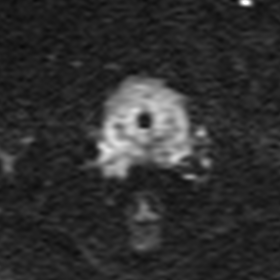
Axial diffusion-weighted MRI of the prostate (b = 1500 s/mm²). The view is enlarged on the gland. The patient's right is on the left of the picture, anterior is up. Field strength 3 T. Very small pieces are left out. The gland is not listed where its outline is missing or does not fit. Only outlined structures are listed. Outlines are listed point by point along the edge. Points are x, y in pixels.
- The prostate gland is at outline (126, 65) (141, 65) (185, 82) (196, 92) (203, 154) (193, 168) (132, 172) (124, 182) (99, 182) (84, 171) (80, 153) (87, 141) (87, 120) (97, 111) (97, 90).
- The lesion lies in the right posterior gland: outline (100, 135) (131, 135) (143, 139) (147, 145) (146, 161) (121, 172) (100, 171) (93, 158) (94, 142).